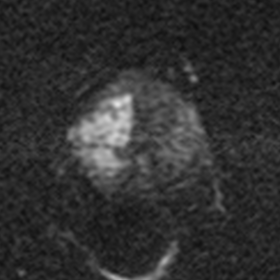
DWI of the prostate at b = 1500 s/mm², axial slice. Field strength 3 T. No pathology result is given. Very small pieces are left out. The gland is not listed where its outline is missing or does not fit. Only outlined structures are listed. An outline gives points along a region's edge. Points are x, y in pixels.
{"prostate gland": "outline (125, 71) (141, 71) (153, 76) (183, 99) (200, 122) (200, 151) (185, 175) (173, 186) (145, 200) (119, 200) (93, 193) (80, 178) (67, 149) (71, 118)", "lesion": "right side of the gland; outline (126, 90) (135, 90) (138, 94) (135, 133) (131, 146) (123, 152) (128, 156) (128, 165) (115, 174) (101, 174) (78, 155) (78, 129) (113, 94); about 30% of the gland's cross-section; markedly hyperintense to the adjacent tissue"}